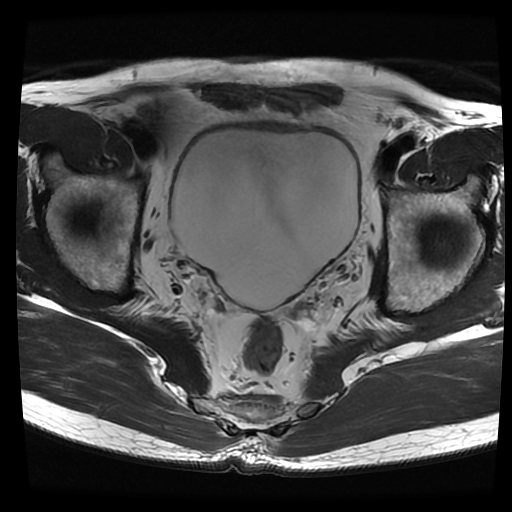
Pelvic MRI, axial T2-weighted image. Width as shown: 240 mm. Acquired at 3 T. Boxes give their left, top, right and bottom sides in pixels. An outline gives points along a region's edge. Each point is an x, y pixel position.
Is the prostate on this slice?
No. The slice is superior to the prostate base.